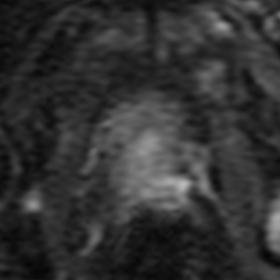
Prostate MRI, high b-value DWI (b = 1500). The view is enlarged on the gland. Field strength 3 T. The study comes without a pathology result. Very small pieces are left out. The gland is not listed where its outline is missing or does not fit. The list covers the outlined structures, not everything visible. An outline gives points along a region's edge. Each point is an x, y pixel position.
Findings: Position of the prostate gland: outline (156, 80) (189, 80) (208, 96) (215, 110) (212, 178) (204, 198) (184, 213) (128, 213) (83, 179) (79, 146) (97, 110) (119, 88). This slice has no outlined lesion.